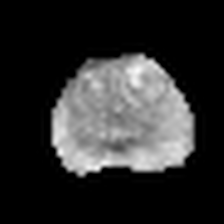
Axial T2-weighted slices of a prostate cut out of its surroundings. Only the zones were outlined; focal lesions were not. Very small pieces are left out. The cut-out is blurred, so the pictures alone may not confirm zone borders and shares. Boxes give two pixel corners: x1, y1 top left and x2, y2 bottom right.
Picture 1. Central gland: box x1=67 y1=54 x2=175 y2=147.
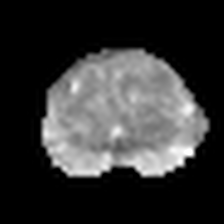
Picture 2. The central gland is at box x1=47 y1=49 x2=195 y2=147.
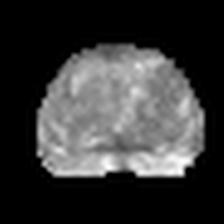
Picture 3. The central gland is at box x1=42 y1=44 x2=195 y2=152.
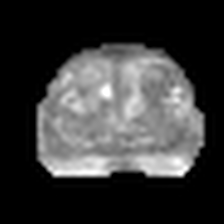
Picture 4. Central gland: box x1=42 y1=44 x2=195 y2=152.
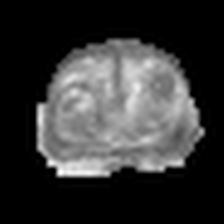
Picture 5. The central gland is at box x1=47 y1=39 x2=190 y2=157.
About 70% of the outlined gland is central gland.